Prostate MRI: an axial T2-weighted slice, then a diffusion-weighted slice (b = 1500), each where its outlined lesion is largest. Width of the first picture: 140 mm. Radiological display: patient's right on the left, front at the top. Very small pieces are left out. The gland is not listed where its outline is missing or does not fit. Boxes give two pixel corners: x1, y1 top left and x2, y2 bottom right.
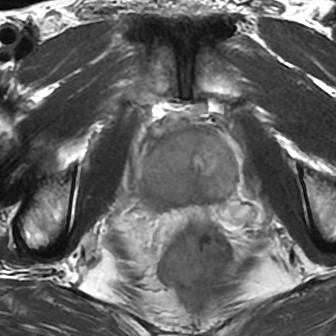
T2: lesion at box x1=143 y1=131 x2=207 y2=209.
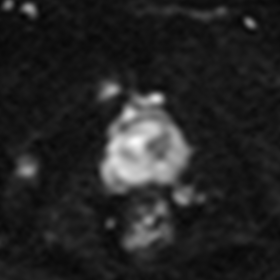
DWI: lesion at box x1=102 y1=101 x2=171 y2=188.
The lesion outlined on T2 is in the right side of the gland, crossing the midline and measures 34 x 24 mm. The lesion outlined on DWI is in the right side of the gland, crossing the midline. It is markedly hyperintense on DWI.